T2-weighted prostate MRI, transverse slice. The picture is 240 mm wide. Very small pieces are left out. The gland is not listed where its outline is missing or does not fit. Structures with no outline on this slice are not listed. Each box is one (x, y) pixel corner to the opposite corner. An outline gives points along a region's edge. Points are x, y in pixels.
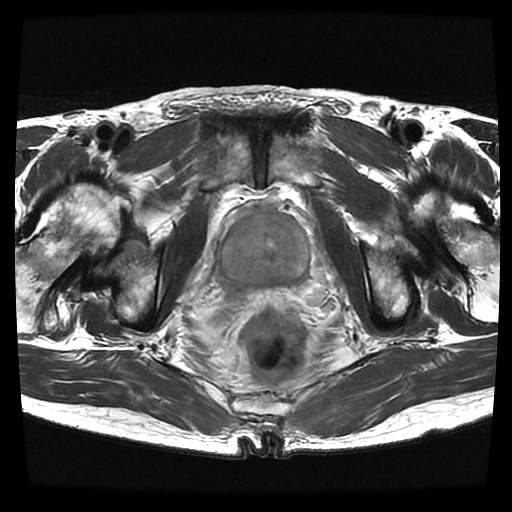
Findings: Level: mid-gland. Prostate: box (211, 201) to (316, 295). Central gland: (261, 251). Periprostatic adipose tissue: (285, 192). It is outlined anterior to and on both sides of the prostate. The lesion (right posterior central gland, crossing the midline): outline 229,235 241,247 282,270 285,280 275,284 252,285 227,275 220,267 220,258 224,241. Size on this slice: 34 x 16 mm. About 75% of the gland's area here is central gland.